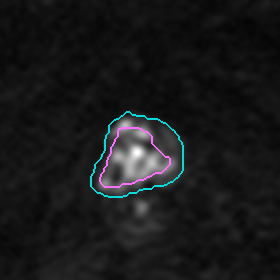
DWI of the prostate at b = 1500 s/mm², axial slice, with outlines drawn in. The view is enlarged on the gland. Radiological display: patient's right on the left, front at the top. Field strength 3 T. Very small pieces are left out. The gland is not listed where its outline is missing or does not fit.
{"cyan": "prostate gland", "magenta": "a lesion in the gland on both sides of the midline"}